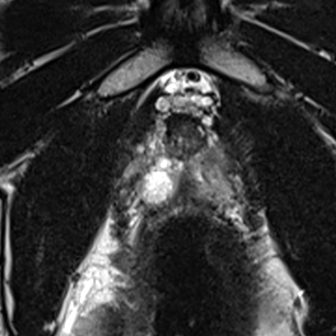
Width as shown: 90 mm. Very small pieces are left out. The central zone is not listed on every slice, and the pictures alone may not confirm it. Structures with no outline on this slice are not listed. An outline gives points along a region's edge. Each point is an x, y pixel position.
T2-weighted prostate MRI, transverse slice. The anterior fibromuscular stroma is at outline 171,114 190,114 194,119 174,119 167,121.